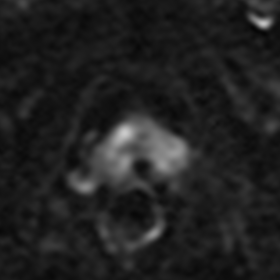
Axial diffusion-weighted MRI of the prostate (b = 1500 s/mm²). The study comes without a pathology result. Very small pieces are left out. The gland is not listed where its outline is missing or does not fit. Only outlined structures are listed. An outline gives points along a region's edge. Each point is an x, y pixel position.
The prostate gland is at outline (139, 101) (201, 133) (204, 165) (187, 182) (153, 197) (77, 197) (65, 181) (69, 155) (102, 115). The lesion is in the right anterior gland, crossing the midline, at outline (134, 112) (140, 112) (147, 123) (148, 138) (144, 149) (140, 151) (109, 150) (108, 127) (120, 115) (129, 115). Relative to the tissue around it, it is hyperintense.